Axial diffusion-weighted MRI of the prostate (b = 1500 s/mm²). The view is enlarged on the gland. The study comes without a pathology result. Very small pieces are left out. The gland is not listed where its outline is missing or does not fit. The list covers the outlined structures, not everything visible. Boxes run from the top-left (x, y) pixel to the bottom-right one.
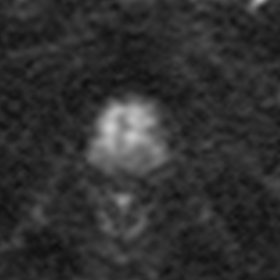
{"prostate": "box (84, 86) to (173, 190)", "lesion": "none outlined"}